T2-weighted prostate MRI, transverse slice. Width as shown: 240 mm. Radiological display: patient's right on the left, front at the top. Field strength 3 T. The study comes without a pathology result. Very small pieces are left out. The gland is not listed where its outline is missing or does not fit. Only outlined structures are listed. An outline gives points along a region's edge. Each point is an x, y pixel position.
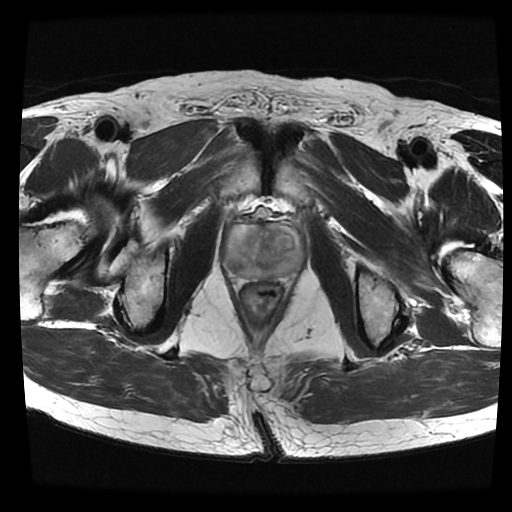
Findings: This slice is at the mid-gland. Prostate gland: outline 257,204 281,211 308,237 309,259 297,277 236,279 221,271 220,245 230,222. The central gland is at outline 270,220 296,234 297,246 285,254 282,264 255,267 240,256 238,243 247,233 245,224. Position of the periprostatic fat: outline 247,195 256,195 258,197 281,197 298,206 299,213 286,214 261,205 246,211 226,208 229,202 239,201. It lies anterior to the gland. The lesion is in the right posterior peripheral zone, at outline 237,258 246,263 246,268 241,273 234,273 227,270 228,261. It measures 9 x 7 mm. It is mildly hypointense to the adjacent prostate tissue. The gland measures 42 mm transverse by 35 mm anteroposterior on this slice. About 40% of the gland's area here is central gland.